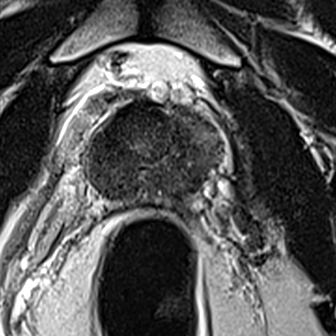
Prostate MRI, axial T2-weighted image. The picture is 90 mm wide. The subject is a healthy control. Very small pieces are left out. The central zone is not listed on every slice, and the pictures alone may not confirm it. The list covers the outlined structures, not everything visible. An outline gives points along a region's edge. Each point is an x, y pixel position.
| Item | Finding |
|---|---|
| Peripheral zone | right outline 101,134 115,158 115,169 128,186 124,196 115,198 101,191 87,172; left outline 173,112 188,112 214,126 223,141 221,161 194,189 184,183 184,172 195,146 176,125 |
| Transition zone | outline 140,127 168,127 174,152 165,159 142,159 120,151 119,142 |
| Central zone (CZ) | outline 147,163 163,163 179,171 178,190 167,193 146,185 141,194 130,196 128,187 132,176 |
| Gland size | 37 x 23 mm (transverse x anteroposterior) |
| Transition zone share | about 25% of the gland's area |